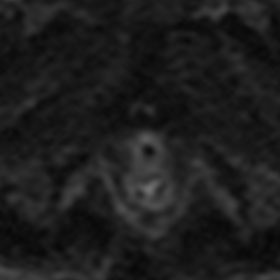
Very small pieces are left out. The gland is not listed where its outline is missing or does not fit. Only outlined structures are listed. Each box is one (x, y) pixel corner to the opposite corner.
- DWI of the prostate at b = 1500 s/mm², axial slice.
- The prostate is at box (122, 128) to (163, 172).
- This slice has no outlined lesion.